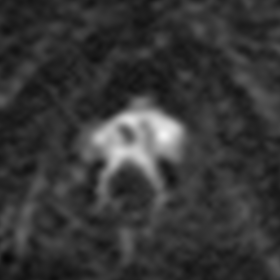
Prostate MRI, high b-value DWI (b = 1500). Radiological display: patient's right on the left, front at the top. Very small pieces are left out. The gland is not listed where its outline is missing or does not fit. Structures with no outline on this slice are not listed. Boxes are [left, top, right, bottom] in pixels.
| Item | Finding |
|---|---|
| Prostate gland | box [72, 89, 194, 176] |
| Lesion | left side of the gland; box [142, 106, 185, 163]; about 25% of the gland's cross-section |